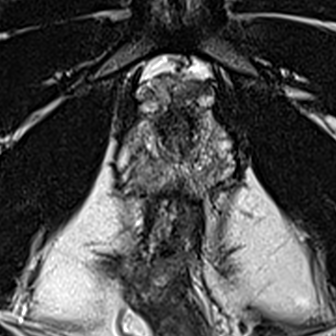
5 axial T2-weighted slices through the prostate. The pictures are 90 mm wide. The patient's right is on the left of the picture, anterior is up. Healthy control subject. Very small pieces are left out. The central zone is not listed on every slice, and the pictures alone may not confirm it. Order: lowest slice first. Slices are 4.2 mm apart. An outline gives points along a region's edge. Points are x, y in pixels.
Picture 1. Position of the peripheral zone: outline 212,116 233,139 233,167 220,186 208,192 185,192 179,185 157,192 140,183 130,161 132,127 138,119 150,119 160,131 162,153 167,158 190,160 205,145.
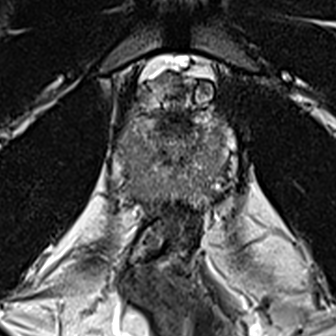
Picture 2. Peripheral zone: outline 199,112 212,114 229,134 229,167 218,188 202,205 142,205 132,199 119,158 119,140 127,128 136,119 155,119 152,152 163,164 186,164 201,151 195,123.
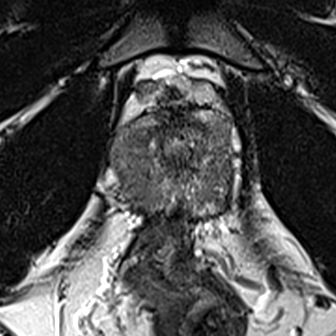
Picture 3. The peripheral zone lies on both sides: on the right at outline 134,117 160,118 154,154 164,176 177,191 157,209 138,205 123,193 117,180 115,140; on the left at outline 201,112 218,114 231,137 231,199 219,209 206,208 190,192 205,166 209,141.
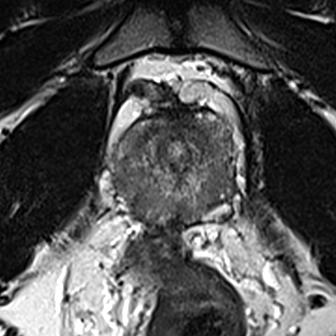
Picture 4. Peripheral zone: right part outline 138,124 154,124 159,131 150,162 154,182 168,201 168,211 159,221 134,212 116,191 120,140; left part outline 202,117 215,119 229,133 233,142 235,187 223,203 206,214 197,214 194,198 204,186 212,183 220,164 220,149 201,130 199,120.
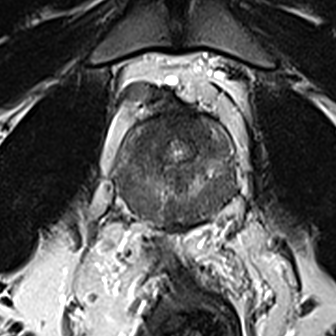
Picture 5. Peripheral zone: right part outline 144,123 158,127 156,141 143,162 147,177 160,192 160,219 152,221 138,214 119,190 119,159 125,141; left part outline 209,121 219,123 227,132 238,153 238,171 233,195 216,214 204,220 192,209 192,201 197,189 210,174 212,153.
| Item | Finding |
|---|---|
| Gland | 32 x 30 mm (transverse x anteroposterior) at its widest |
| Transition zone | about 25% of the outlined gland |